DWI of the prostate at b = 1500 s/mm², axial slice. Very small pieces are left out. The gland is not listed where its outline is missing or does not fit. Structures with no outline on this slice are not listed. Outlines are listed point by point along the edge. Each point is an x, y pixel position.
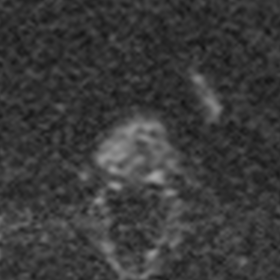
- Position of the prostate gland: outline 140,101 174,112 202,140 205,177 196,192 116,192 95,186 87,178 83,170 86,137 105,115.
- The lesion lies in the left side of the gland: outline 156,130 177,130 190,149 190,168 181,183 158,177 146,165 146,140.